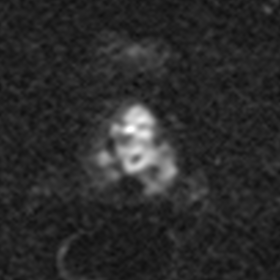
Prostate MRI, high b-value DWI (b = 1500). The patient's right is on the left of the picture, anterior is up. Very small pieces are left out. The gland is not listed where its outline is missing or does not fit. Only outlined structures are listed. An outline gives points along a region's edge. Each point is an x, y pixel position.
Findings: The prostate is at outline (124, 91) (153, 91) (168, 100) (182, 119) (185, 151) (180, 183) (162, 201) (102, 204) (90, 198) (73, 176) (70, 132). The lesion is in the left side of the gland, crossing the midline, at outline (146, 100) (166, 114) (166, 148) (146, 168) (123, 168) (111, 158) (111, 128) (128, 103). It occupies about 30% of the gland on this slice. It is markedly hyperintense to the adjacent prostate tissue.